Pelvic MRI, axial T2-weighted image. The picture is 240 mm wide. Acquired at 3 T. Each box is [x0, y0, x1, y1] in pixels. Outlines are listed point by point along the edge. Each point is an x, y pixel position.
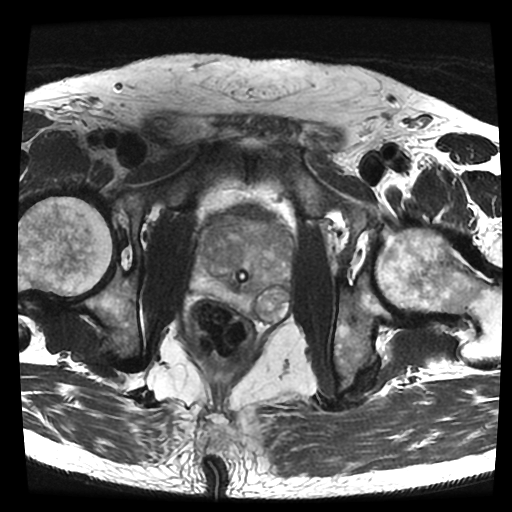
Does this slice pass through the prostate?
Yes.
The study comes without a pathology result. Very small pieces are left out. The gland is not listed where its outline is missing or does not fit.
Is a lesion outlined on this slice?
Yes, one.
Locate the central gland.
Box [198, 205, 299, 323].
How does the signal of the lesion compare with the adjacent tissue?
Mildly hypointense.
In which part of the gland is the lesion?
In the right anterior central gland.
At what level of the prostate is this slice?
Mid-gland.
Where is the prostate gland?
Box [188, 199, 302, 328].
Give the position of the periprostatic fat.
Outline 222,172 235,174 249,183 265,177 284,179 299,210 299,225 253,199 214,205 195,213 203,186.